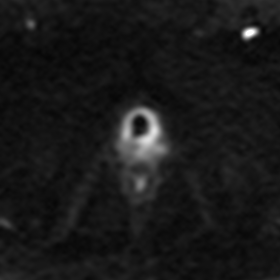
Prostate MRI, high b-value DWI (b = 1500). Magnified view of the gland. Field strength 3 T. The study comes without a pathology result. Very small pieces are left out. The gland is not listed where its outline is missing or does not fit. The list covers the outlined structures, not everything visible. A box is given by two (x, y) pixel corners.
The prostate gland is at box (108, 97)-(174, 168). The lesion lies in the left posterior gland: box (136, 128)-(165, 160). Relative to the tissue around it, it is markedly hyperintense.